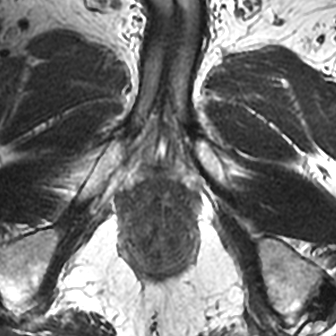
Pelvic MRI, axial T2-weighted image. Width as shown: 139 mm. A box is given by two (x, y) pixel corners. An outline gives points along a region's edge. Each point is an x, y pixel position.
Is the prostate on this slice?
The prostate is not on this slice. The slice is inferior to the prostate apex.